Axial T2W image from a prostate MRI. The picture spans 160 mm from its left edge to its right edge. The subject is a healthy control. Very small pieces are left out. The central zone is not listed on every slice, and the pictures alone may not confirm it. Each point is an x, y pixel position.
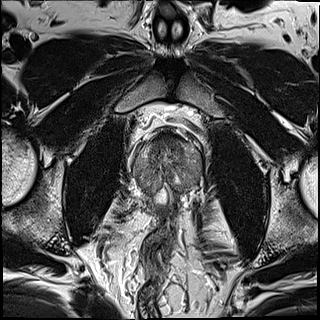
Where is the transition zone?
(167, 158).
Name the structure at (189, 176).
The peripheral zone (PZ).
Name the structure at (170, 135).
The anterior fibromuscular stroma (AFMS).